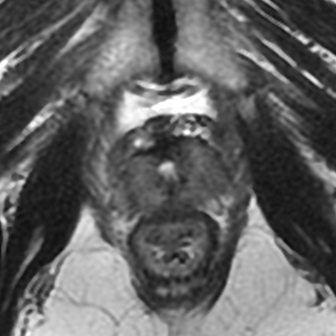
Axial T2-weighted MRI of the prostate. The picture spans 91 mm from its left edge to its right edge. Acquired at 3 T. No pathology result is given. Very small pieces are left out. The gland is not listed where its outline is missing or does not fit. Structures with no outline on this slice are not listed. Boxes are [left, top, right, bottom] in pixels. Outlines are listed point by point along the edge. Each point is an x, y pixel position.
Findings: Prostate gland: box [101, 113, 241, 225]. Position of the central gland: box [125, 132, 230, 209]. The periprostatic adipose tissue is at outline 182,70 203,72 220,84 225,92 222,116 173,109 139,118 123,132 108,131 108,98 122,75 144,72 164,80. It is outlined anterior to the prostate. Fat-to-gland area ratio on this slice: about 0.4. This slice has no outlined lesion.